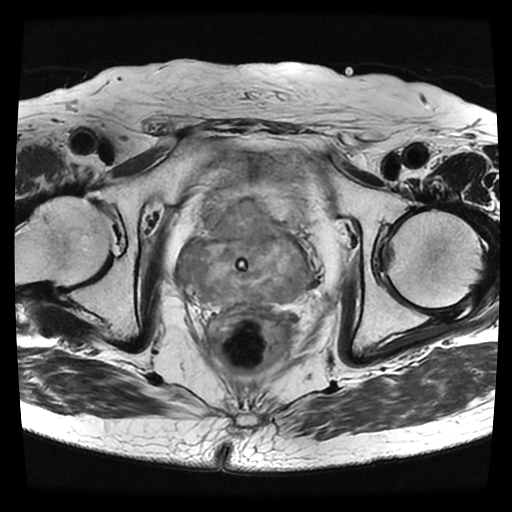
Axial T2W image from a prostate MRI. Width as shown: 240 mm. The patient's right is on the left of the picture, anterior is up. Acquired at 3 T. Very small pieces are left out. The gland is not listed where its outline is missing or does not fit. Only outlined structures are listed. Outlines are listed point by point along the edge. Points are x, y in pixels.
Findings: Level: mid-gland. Position of the prostate gland: outline 243,197 258,201 307,250 321,284 305,301 211,312 196,308 176,289 170,268 180,243. The periprostatic fat appears in 2 pieces: outline 199,192 205,193 206,198 201,209 199,228 176,250 169,278 163,271 163,256 170,223 178,207 191,195; outline 316,186 328,197 341,227 347,275 338,300 316,293 322,279 308,244 298,235 307,222. It is outlined on both sides of the prostate. Fat-to-gland area ratio on this slice: about 0.4. The lesion is in the gland on both sides of the midline, in 3 parts on this slice, at outline 196,235 205,237 211,248 209,281 217,285 217,294 209,303 187,294 173,276 179,249; outline 244,201 256,203 276,222 281,228 280,237 254,247 239,246 216,237 215,226 219,218 226,210; outline 298,263 310,272 309,288 294,302 276,301 272,289 278,277. It takes up about 45% of the gland's cross-section. Relative to the tissue around it, it is mildly hypointense. The gland measures 70 mm transverse by 53 mm anteroposterior on this slice.